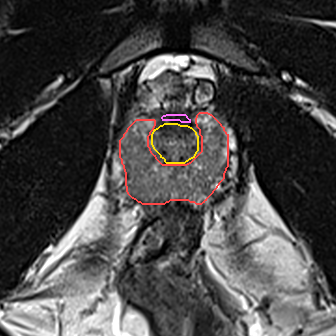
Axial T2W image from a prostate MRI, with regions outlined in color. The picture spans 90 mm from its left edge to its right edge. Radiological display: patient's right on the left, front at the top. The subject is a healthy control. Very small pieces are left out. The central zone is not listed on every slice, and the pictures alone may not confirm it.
The magenta line outlines the anterior fibromuscular stroma (AFMS). The red line outlines the peripheral zone (PZ). Yellow: the transition zone (TZ).